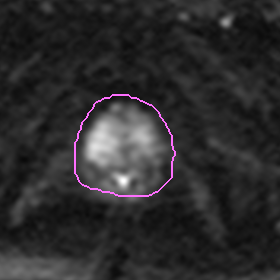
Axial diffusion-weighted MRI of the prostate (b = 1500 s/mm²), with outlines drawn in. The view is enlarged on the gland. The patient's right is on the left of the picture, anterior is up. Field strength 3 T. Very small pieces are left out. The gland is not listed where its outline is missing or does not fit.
{"magenta": "prostate"}